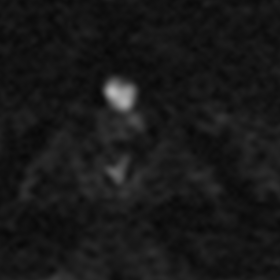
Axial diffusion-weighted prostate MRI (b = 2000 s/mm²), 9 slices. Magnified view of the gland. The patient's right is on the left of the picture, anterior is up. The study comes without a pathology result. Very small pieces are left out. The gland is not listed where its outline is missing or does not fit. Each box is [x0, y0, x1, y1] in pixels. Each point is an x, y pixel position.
Picture 1. The lesion lies in the prostate region, mostly right of the midline: (119, 91).
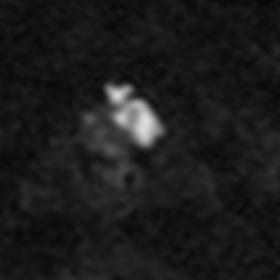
Picture 2. The prostate is at box [75, 62, 179, 191]. The lesion (gland on both sides of the midline): box [101, 81, 168, 154].
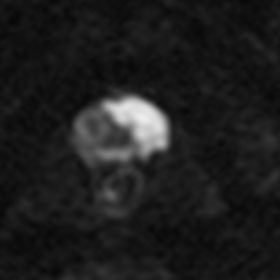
Picture 3. Prostate: box [64, 88, 186, 173]. The lesion (left side of the gland, crossing the midline): box [98, 99, 171, 158].
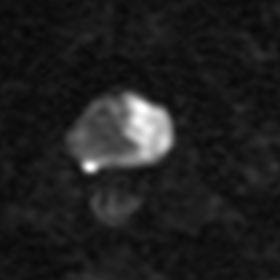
Picture 4. Position of the prostate: box [64, 77, 190, 176]. The lesion (left side of the gland): box [116, 88, 175, 165].
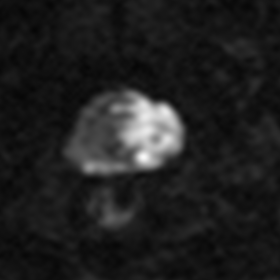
Picture 5. The prostate is at box [57, 81, 193, 184]. The lesion lies in the left side of the gland: box [112, 92, 182, 169].
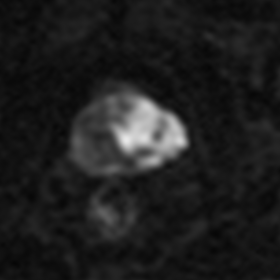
Picture 6. Prostate: box [61, 81, 193, 187]. The lesion is in the left side of the gland, crossing the midline, at box [112, 95, 186, 165].
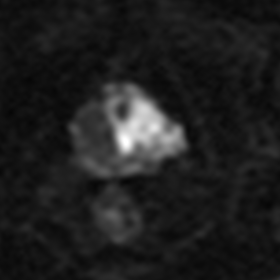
Picture 7. Prostate: box [61, 73, 197, 180]. The lesion (gland on both sides of the midline): box [105, 88, 171, 158].
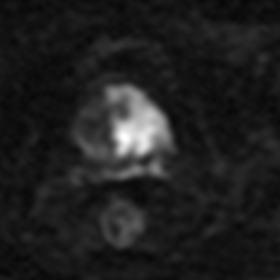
Picture 8. Position of the prostate: box [68, 77, 182, 187]. The lesion is in the left side of the gland, crossing the midline, at box [109, 95, 171, 162].
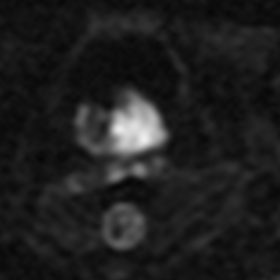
Picture 9. Prostate: box [68, 84, 186, 188]. The lesion lies in the left side of the gland, crossing the midline: box [101, 95, 168, 154].
The lesion is in the left side of the gland, crossing the midline, on pictures 1 to 9; markedly hyperintense to the adjacent tissue on picture 5.